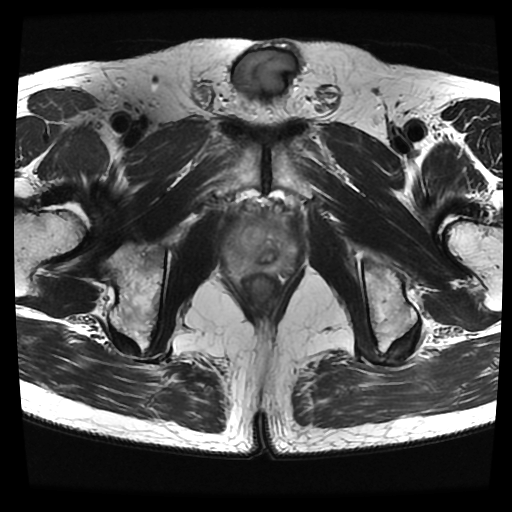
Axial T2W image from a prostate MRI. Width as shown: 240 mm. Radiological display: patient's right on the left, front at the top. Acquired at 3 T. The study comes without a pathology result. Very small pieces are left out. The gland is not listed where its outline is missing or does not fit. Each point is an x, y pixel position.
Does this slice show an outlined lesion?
Yes, one.
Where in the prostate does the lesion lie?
In the right anterior gland, crossing the midline.
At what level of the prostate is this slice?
Apex.
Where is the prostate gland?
(262, 241).
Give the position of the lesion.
(255, 231).
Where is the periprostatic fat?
(279, 194).